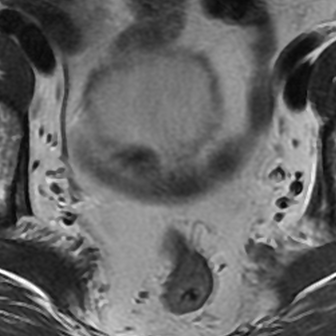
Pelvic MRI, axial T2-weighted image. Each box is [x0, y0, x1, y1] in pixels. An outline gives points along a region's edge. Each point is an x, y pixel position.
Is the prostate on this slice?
No. The slice is superior to the prostate base.